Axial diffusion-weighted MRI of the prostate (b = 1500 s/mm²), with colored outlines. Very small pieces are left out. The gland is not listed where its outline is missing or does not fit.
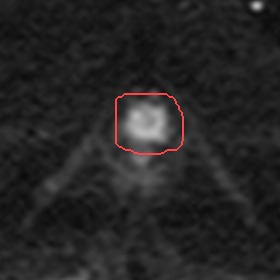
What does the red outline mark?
The prostate gland.